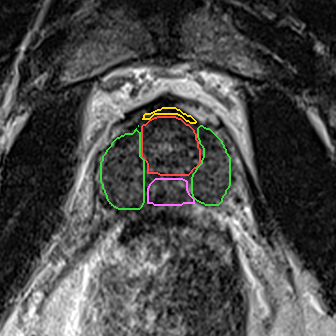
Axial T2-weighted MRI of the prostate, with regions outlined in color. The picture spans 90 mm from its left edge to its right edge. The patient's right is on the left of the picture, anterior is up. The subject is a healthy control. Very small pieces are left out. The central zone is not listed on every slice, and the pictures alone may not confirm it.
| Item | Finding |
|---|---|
| Yellow | anterior fibromuscular stroma |
| Magenta | central zone (CZ) |
| Green | peripheral zone (PZ) |
| Red | transition zone |